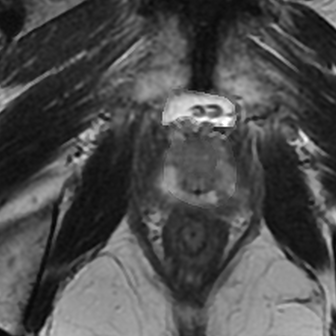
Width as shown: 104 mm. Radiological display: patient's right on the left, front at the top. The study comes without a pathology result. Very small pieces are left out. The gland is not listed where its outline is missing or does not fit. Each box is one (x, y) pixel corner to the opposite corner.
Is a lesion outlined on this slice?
Yes, one.
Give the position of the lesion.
Box (179, 136) to (218, 177).
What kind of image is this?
Prostate MRI, axial T2-weighted image.
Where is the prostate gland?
Box (162, 121) to (238, 210).
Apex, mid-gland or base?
Apex.
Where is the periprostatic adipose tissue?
Box (159, 86) to (238, 128).
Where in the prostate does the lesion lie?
In the gland on both sides of the midline.